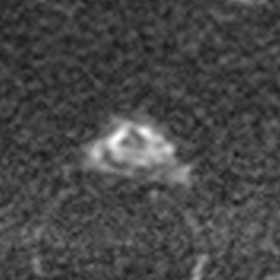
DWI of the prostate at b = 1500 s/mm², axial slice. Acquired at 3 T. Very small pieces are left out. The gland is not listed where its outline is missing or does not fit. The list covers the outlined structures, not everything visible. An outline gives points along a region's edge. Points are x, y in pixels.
{"prostate": "outline 124,101 183,114 199,131 210,158 210,180 192,201 155,205 124,192 97,189 74,170 71,151 82,131", "lesion": "left side of the gland; outline 169,126 180,135 180,146 193,164 193,183 188,189 158,187 139,161 139,144; hyperintense to the adjacent tissue"}